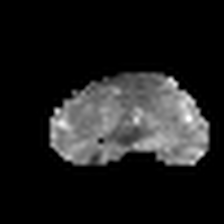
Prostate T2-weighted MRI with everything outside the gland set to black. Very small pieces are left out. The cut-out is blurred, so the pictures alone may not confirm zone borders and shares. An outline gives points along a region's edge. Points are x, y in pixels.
Picture 1. The peripheral zone is at outline 188,96 209,123 209,150 194,165 167,165 152,152 129,152 106,165 74,165 50,145 50,119 66,101 72,126 79,134 93,135 102,143 149,143 178,127 187,113.
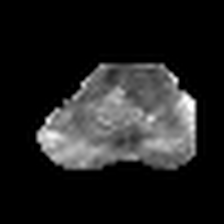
Picture 2. Peripheral zone: outline 184,92 196,103 196,153 177,169 156,170 140,161 119,161 98,170 68,170 56,165 37,141 46,118 71,100 73,115 97,143 157,143 178,127.
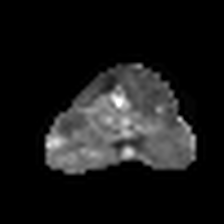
Picture 3. Position of the peripheral zone: outline 69,110 83,129 106,143 153,143 181,117 195,135 195,160 182,170 156,170 140,161 124,161 83,174 51,169 46,164 46,136 55,118.
Summary: The prostate has its largest area on picture 2. About 55% of the outlined gland is central gland.